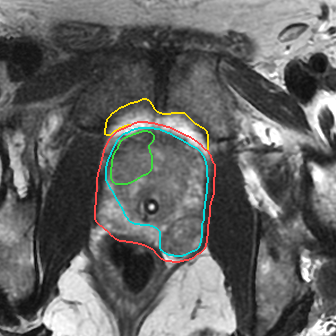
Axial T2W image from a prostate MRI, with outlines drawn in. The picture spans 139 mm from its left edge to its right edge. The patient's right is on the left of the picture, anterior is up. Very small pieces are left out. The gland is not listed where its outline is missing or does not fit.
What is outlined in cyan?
The central gland.
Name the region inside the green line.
A lesion in the right anterior central gland.
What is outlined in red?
The prostate.
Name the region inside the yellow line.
The periprostatic adipose tissue.
About 75% of the gland's area here is central gland.